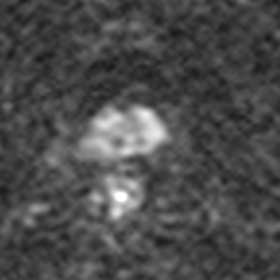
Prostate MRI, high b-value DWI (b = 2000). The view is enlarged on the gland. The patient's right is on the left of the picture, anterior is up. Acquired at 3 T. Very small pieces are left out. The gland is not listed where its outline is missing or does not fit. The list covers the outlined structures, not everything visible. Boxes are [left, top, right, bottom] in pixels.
- Prostate: box [83, 104, 172, 166].
- This slice has no outlined lesion.